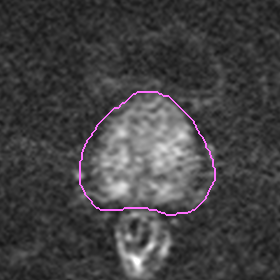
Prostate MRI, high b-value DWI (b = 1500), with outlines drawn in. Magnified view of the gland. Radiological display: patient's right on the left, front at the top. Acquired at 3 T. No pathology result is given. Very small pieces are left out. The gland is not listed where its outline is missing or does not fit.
- The magenta line outlines the prostate.